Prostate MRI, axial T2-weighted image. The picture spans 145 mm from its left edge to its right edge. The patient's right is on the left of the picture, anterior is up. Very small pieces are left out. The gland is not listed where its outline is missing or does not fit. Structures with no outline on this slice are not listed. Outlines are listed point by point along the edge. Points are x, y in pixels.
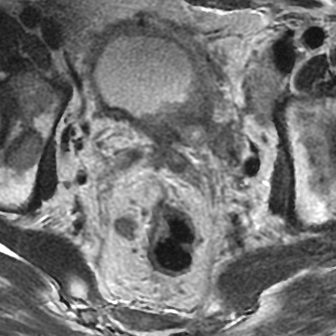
Findings: The lesion is in the prostate region, mostly left of the midline, at outline 197,90 215,94 214,117 227,120 236,129 239,156 233,161 221,160 180,145 178,147 186,160 184,175 152,167 150,155 154,142 141,126 142,119 181,106. It measures 45 x 34 mm.